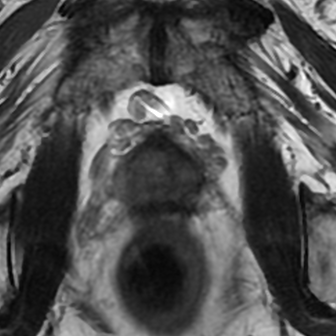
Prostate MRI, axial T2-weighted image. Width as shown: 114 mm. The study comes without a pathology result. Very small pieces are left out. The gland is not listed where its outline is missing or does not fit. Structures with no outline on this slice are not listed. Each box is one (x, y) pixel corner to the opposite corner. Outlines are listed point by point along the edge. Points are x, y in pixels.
Findings: The slice passes through the prostate at the mid-gland. The prostate is at box (121, 137) to (206, 217). Position of the periprostatic adipose tissue: outline 163,86 202,91 239,142 246,158 242,222 226,208 221,174 201,147 180,133 147,132 133,138 110,168 116,207 106,238 100,245 80,242 69,225 84,195 76,184 90,148 84,125 119,90. It is outlined anterior to and on both sides of the prostate. Its area is about 2.1 times that of the gland on this slice. The lesion lies in the posterior gland on both sides of the midline: box (130, 181) to (196, 212). Size on this slice: 24 x 9 mm. It is mildly hypointense to the adjacent prostate tissue. On this slice the prostate is 29 mm wide and 27 mm front to back.